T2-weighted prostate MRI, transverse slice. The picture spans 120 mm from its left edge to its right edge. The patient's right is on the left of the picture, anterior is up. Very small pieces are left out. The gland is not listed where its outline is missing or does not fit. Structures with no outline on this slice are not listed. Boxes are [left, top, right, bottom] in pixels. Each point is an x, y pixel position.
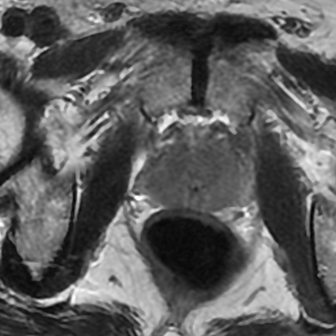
Prostate gland: box [134, 121, 263, 214]. Periprostatic adipose tissue: (179, 112). It is outlined anterior to the prostate. In the midline the fat in front of the gland is 6 mm thick. The lesion (right side of the gland, crossing the midline): box [143, 140, 225, 208]. Size on this slice: 31 x 22 mm. It occupies about 35% of the gland on this slice. It is mildly hypointense to the adjacent prostate tissue.